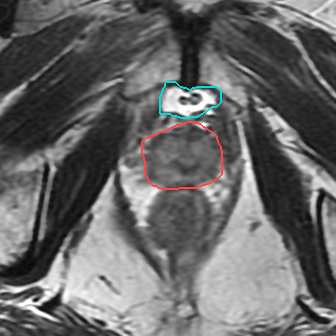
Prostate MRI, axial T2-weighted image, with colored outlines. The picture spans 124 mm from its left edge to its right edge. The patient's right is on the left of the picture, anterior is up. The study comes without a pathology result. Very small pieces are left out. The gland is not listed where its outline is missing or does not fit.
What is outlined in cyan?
The periprostatic adipose tissue.
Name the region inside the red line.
The prostate gland.
On this slice the prostate is 29 mm wide and 24 mm front to back.